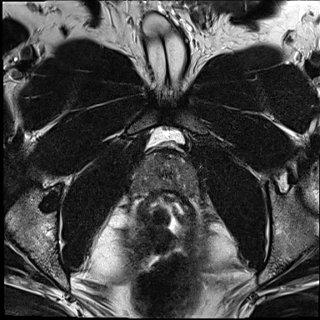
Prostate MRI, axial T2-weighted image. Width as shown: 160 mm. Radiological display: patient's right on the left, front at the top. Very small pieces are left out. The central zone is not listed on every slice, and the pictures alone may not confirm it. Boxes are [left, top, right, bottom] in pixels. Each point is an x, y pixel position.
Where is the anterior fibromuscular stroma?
Box [155, 151, 179, 157].
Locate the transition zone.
Box [151, 155, 180, 180].
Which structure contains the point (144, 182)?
The peripheral zone.